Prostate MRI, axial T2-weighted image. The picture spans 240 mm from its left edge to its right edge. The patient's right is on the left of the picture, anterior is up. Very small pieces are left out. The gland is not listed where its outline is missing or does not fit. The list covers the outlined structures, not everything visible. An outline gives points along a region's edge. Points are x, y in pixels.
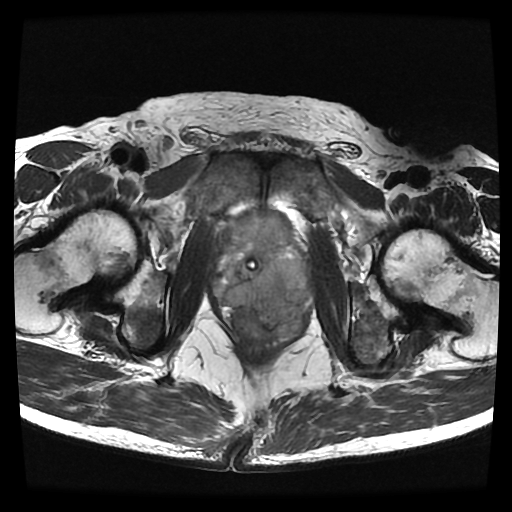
- The slice passes through the prostate at the mid-gland.
- Position of the prostate: outline 265,209 283,211 295,225 318,289 318,315 305,341 295,346 272,340 247,312 228,314 214,297 213,281 229,255 230,229 241,218.
- Periprostatic fat, in 2 parts: outline 243,201 256,202 258,209 240,216 227,217 227,208 233,207; outline 271,196 305,208 314,215 315,241 311,246 303,240 299,225 289,214 273,205 266,205. It lies anterior to the gland. Fat-to-gland area ratio on this slice: about 0.1.
- The lesion (left posterior gland, crossing the midline): outline 269,263 280,265 297,294 310,292 312,297 311,318 293,340 281,339 265,326 252,307 230,309 222,303 225,289 245,282. Size on this slice: 43 x 30 mm. It occupies about 40% of the gland on this slice. Relative to the tissue around it, it is mildly hypointense.
- On this slice the prostate is 49 mm wide and 64 mm front to back.